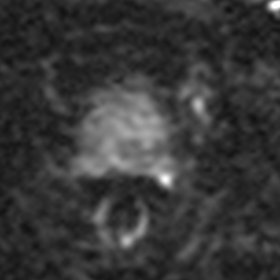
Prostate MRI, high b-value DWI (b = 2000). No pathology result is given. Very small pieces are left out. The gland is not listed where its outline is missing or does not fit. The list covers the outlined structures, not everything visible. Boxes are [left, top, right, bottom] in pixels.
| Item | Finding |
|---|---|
| Prostate gland | box [65, 87, 175, 179] |
| Lesion | none outlined |